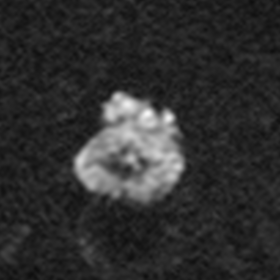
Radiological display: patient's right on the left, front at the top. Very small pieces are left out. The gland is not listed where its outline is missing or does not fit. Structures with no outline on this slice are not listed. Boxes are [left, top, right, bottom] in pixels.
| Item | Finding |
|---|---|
| Study | DWI of the prostate at b = 1500 s/mm², axial slice |
| Prostate gland | box [67, 75, 191, 215] |
| Lesion | left anterior gland, crossing the midline; box [97, 83, 183, 154]; about 30% of the gland's cross-section; hyperintense to the adjacent tissue |